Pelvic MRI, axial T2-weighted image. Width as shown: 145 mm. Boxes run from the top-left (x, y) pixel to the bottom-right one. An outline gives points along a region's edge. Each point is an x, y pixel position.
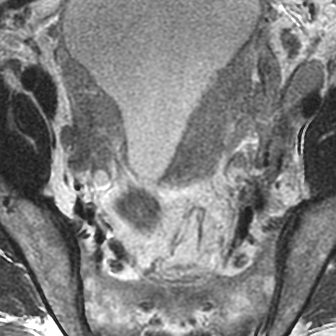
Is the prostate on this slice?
No. The slice is superior to the prostate base.